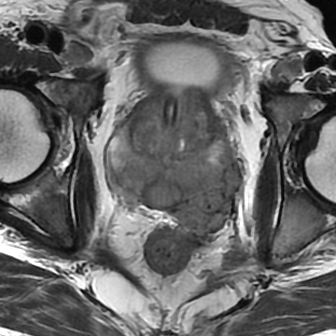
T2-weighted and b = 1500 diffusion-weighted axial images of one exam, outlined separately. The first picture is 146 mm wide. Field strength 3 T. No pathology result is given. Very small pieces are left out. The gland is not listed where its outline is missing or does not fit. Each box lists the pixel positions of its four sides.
T2: lesion at box left=110, top=125, right=241, bottom=232.
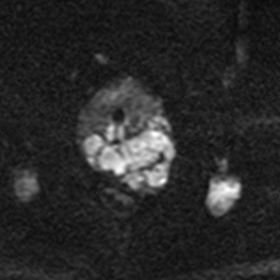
DWI: lesion at box left=80, top=114, right=177, bottom=193.
The lesion outlined on T2 is in the gland on both sides of the midline and measures 60 x 43 mm. The lesion outlined on DWI is in the posterior gland on both sides of the midline. It is markedly hyperintense on DWI.